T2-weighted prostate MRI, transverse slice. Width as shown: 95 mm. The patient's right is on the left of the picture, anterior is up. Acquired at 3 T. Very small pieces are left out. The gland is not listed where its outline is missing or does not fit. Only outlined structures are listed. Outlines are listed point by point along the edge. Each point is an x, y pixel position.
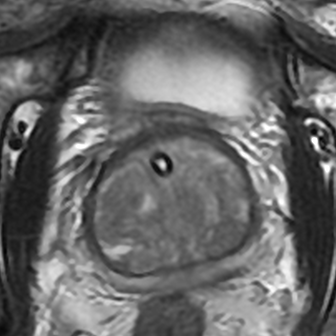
{"prostate gland": "outline (153, 122) (198, 122) (237, 138) (267, 201) (268, 262) (226, 286) (171, 298) (103, 288) (79, 250) (82, 196) (100, 157)", "central gland": "outline (171, 132) (205, 133) (245, 166) (252, 230) (227, 259) (123, 278) (92, 247) (87, 196) (110, 159) (146, 133)", "lesion": "right central gland; outline (125, 170) (143, 178) (145, 202) (130, 236) (117, 249) (107, 249) (101, 243) (101, 211) (108, 188); 23 x 11 mm", "gland size": "53 x 49 mm (transverse x anteroposterior)", "central gland share": "about 70% of the gland's area"}